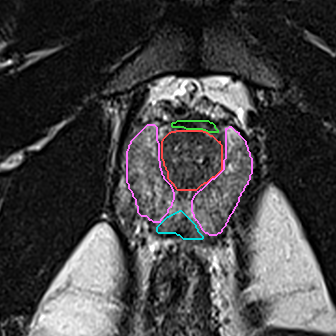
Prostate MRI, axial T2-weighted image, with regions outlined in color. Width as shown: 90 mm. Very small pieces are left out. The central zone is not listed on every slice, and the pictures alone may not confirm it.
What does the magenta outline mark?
The peripheral zone (PZ).
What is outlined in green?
The anterior fibromuscular stroma (AFMS).
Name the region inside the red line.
The transition zone.
About 30% of the gland's area here is transition zone. The peripheral zone is hyperintense to the transition zone.